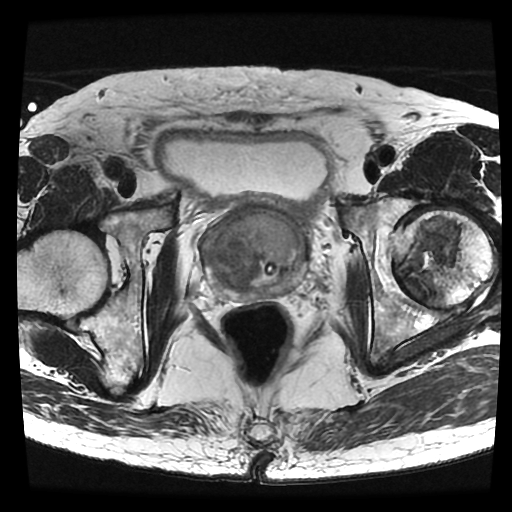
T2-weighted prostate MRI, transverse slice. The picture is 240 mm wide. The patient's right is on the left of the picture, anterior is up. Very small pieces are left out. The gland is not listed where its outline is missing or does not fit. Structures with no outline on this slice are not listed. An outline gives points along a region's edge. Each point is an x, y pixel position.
This slice is at the mid-gland. Prostate: outline (243, 205) (279, 208) (306, 229) (311, 275) (285, 299) (227, 301) (208, 286) (196, 257) (198, 242) (210, 227). The central gland is at outline (215, 233) (242, 237) (248, 242) (263, 265) (256, 287) (248, 286) (243, 290) (212, 275) (208, 249). The lesion lies in the left anterior gland, crossing the midline: outline (245, 213) (272, 214) (291, 223) (300, 248) (297, 260) (280, 267) (255, 253) (240, 234) (226, 227) (230, 220). It measures 37 x 21 mm. It occupies about 30% of the gland on this slice. On this slice the prostate is 53 mm wide and 45 mm front to back.